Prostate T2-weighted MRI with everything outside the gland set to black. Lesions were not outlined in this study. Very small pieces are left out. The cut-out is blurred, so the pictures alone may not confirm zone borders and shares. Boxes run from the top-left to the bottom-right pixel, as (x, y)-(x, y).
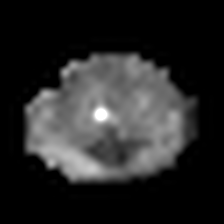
Picture 1. Position of the central gland: box (54, 54)-(176, 161).
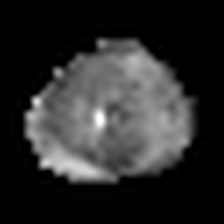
Picture 2. The central gland is at box (40, 39)-(183, 168).
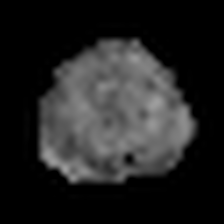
Picture 3. Central gland: box (47, 39)-(183, 161).
- About 70% of the outlined gland is central gland.